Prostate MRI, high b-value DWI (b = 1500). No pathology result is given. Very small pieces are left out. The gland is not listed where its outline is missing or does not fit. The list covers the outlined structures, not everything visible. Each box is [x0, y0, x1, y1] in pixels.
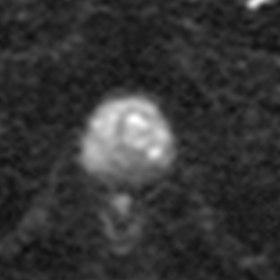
{"prostate gland": "box [80, 93, 173, 186]", "lesion": "none outlined"}